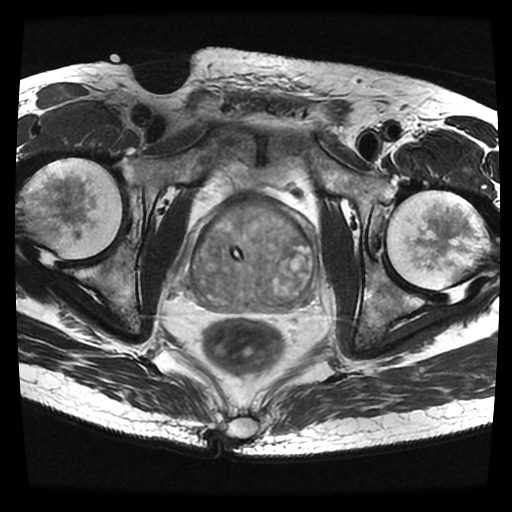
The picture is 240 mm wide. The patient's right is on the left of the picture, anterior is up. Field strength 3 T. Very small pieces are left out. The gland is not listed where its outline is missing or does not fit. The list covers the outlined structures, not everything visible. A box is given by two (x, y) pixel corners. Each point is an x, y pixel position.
Findings: T2-weighted prostate MRI, transverse slice. Position of the prostate gland: box (179, 190)-(322, 317). The central gland is at (250, 253). The periprostatic fat is at (288, 176). It lies anterior to the gland. Its area is about 0.3 times that of the gland on this slice. No lesion is outlined on this slice. The gland measures 67 mm transverse by 60 mm anteroposterior on this slice. About 75% of the gland's area here is central gland.